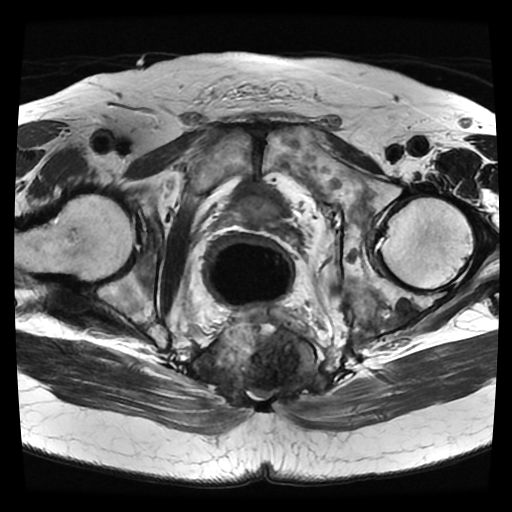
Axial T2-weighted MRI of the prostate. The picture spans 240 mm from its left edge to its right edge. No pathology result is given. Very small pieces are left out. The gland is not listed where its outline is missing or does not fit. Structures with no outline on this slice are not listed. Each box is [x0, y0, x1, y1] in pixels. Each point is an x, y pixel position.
- Level: base.
- Prostate gland: box [227, 181, 288, 220].
- The periprostatic adipose tissue appears in 2 pieces: (219, 194); (299, 199). It is outlined on both sides of the prostate.
- No lesion is outlined on this slice.
- The gland measures 29 mm transverse by 18 mm anteroposterior on this slice.